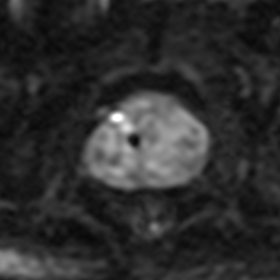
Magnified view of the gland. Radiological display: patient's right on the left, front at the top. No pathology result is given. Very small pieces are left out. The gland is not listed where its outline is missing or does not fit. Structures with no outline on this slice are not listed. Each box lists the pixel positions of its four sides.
Prostate MRI, high b-value DWI (b = 1500). Position of the prostate: box left=84, top=86, right=215, bottom=194. This slice has no outlined lesion.